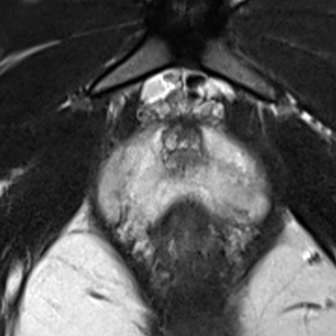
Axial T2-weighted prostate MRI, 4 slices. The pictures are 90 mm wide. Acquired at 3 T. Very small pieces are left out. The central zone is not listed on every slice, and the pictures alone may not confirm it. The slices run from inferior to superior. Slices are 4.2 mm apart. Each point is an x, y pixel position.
Picture 1. Anterior fibromuscular stroma: (189, 121).
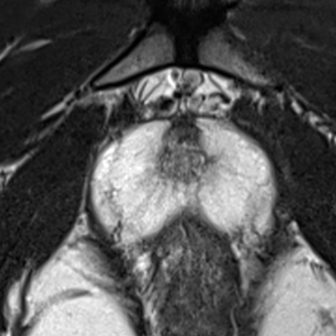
Picture 2. The anterior fibromuscular stroma is at (185, 127).
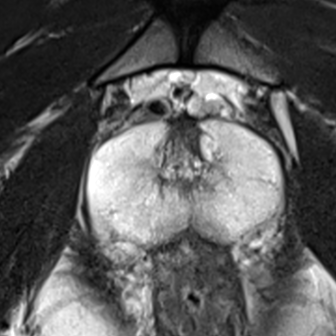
Picture 3. Position of the anterior fibromuscular stroma: (177, 124).
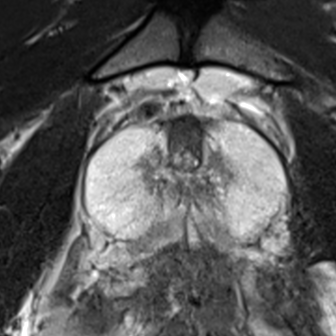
Picture 4. Anterior fibromuscular stroma: (189, 126).
{"gland": "54 x 35 mm (transverse x anteroposterior) at its widest", "transition zone": "about 15% of the outlined gland", "peripheral zone": "about 75% of the outlined gland"}